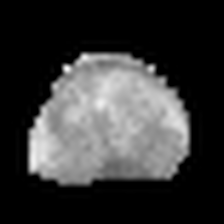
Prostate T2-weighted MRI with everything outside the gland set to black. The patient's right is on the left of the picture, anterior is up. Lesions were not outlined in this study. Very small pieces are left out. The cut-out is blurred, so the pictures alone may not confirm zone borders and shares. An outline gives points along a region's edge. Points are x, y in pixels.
Picture 1. The central gland is at outline (88, 52) (130, 53) (167, 79) (167, 114) (141, 146) (77, 146) (51, 120) (52, 83).
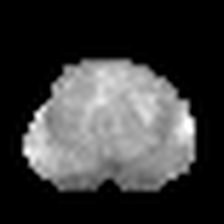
Picture 2. Central gland: outline (86, 58) (146, 64) (178, 89) (179, 118) (165, 144) (124, 169) (95, 169) (52, 144) (51, 85) (65, 66).
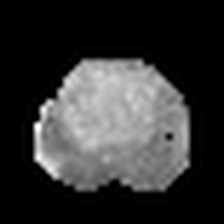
Picture 3. Position of the central gland: outline (86, 58) (138, 58) (166, 76) (173, 131) (165, 151) (135, 170) (63, 155) (50, 102).
- About 60% of the outlined gland is central gland.